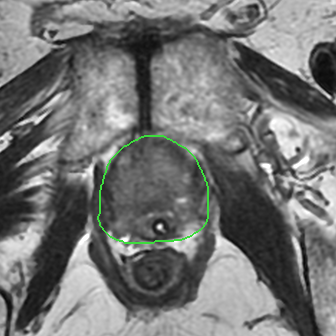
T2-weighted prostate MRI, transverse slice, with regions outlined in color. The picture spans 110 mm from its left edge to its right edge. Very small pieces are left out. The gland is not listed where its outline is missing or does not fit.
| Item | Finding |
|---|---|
| Green | prostate |
This slice is at the apex.